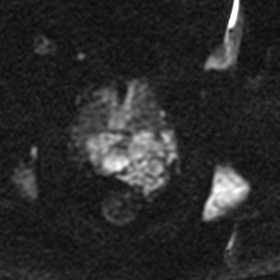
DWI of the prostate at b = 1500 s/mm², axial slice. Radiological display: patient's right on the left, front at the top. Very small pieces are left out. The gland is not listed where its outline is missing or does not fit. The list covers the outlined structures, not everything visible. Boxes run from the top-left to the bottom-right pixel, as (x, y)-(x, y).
- Position of the prostate gland: box (67, 76)-(190, 209).
- The lesion is in the gland on both sides of the midline, at box (82, 124)-(176, 198). It takes up about 45% of the gland's cross-section. It is markedly hyperintense to the adjacent prostate tissue.